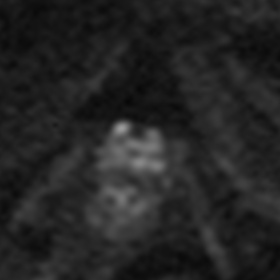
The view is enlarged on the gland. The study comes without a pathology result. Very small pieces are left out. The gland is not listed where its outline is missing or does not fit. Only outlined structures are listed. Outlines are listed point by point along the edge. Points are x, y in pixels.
- Prostate MRI, high b-value DWI (b = 1500).
- Position of the prostate: outline (107, 94) (140, 94) (152, 111) (182, 128) (186, 166) (168, 192) (90, 183) (81, 166) (80, 137) (89, 108).
- The lesion lies in the right anterior gland: outline (111, 111) (132, 111) (137, 116) (137, 142) (132, 147) (103, 147) (98, 142) (98, 128). Relative to the tissue around it, it is hyperintense.